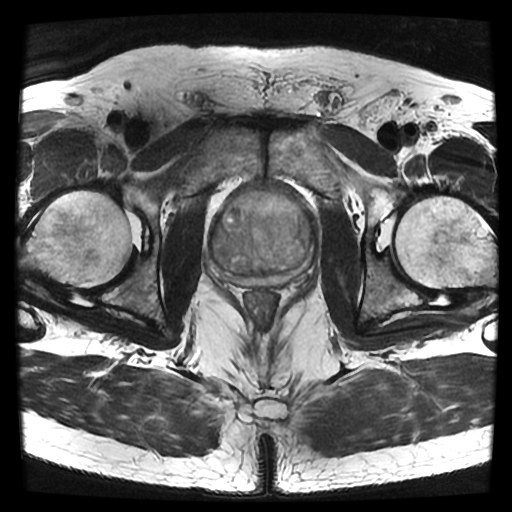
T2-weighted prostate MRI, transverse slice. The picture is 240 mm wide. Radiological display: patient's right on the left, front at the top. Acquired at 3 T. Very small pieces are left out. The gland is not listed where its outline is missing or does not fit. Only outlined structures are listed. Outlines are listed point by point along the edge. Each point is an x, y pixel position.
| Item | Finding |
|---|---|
| Level | mid-gland |
| Prostate | outline 257,174 285,177 304,190 322,231 313,266 271,290 218,283 204,267 212,208 223,193 |
| Central gland | outline 242,192 284,195 301,207 313,227 308,257 280,273 238,273 220,264 212,255 217,214 |
| Periprostatic adipose tissue | outline 252,167 285,169 309,182 318,195 321,225 312,205 303,192 293,183 277,176 258,175 240,185 227,189 219,196 210,210 207,225 203,228 202,234 199,234 208,197 215,186 229,176 240,172 244,173; anterior to and on both sides of the gland |
| Lesion | right anterior central gland; outline 230,205 242,207 240,231 222,223 222,215; 12 x 9 mm |
| Gland size | 54 x 53 mm (transverse x anteroposterior) |
| Central gland share | about 65% of the gland's area |